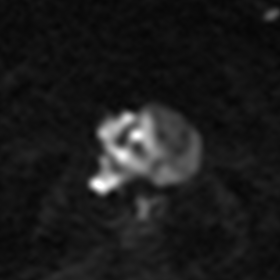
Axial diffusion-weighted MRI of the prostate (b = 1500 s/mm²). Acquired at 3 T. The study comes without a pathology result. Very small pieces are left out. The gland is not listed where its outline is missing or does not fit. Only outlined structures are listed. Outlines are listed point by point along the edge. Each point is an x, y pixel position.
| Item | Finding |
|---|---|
| Prostate | outline (153, 102) (181, 110) (202, 127) (203, 166) (173, 188) (134, 185) (108, 199) (86, 195) (89, 168) (99, 161) (100, 121) (118, 110) |
| Lesion | right side of the gland, crossing the midline; outline (147, 113) (156, 117) (157, 129) (167, 146) (163, 166) (105, 192) (94, 192) (92, 179) (106, 161) (107, 125) (118, 117) (140, 117); about 45% of the gland's cross-section; markedly hyperintense to the adjacent tissue |